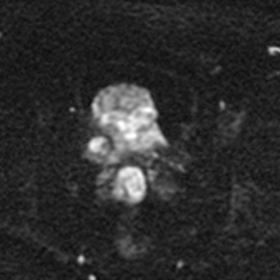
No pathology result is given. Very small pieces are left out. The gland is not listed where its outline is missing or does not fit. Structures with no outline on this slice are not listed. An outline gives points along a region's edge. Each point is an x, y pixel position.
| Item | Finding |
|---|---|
| Study | DWI of the prostate at b = 1500 s/mm², axial slice |
| Lesion | prostate region, across the midline; outline 98,90 110,93 111,106 119,111 133,111 142,104 158,104 162,108 160,123 170,135 170,148 161,152 179,159 186,166 183,174 171,176 152,187 152,203 147,211 139,215 131,217 114,213 104,208 95,195 95,183 102,174 85,158 85,140 88,135 97,131 97,127 90,117 90,98 |